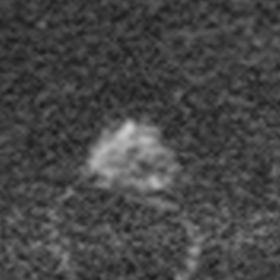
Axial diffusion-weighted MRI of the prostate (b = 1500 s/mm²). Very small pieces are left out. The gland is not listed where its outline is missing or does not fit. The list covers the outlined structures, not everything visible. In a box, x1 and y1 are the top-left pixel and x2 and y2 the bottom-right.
- The prostate is at box x1=75 y1=102 x2=203 y2=213.
- The lesion (left side of the gland, crossing the midline): box x1=123 y1=134 x2=187 y2=201. It takes up about 35% of the gland's cross-section.